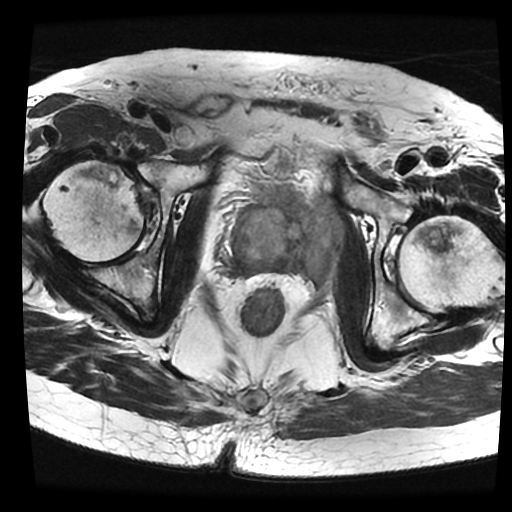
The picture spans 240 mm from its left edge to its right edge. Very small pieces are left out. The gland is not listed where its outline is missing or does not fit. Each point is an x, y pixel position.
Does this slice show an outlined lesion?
Yes, one.
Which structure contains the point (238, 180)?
The periprostatic fat.
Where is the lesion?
(316, 235).
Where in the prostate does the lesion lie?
In the left side of the gland, crossing the midline.
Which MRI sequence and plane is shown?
Prostate MRI, axial T2-weighted image.
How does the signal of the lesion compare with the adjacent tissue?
Mildly hypointense.
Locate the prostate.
(286, 232).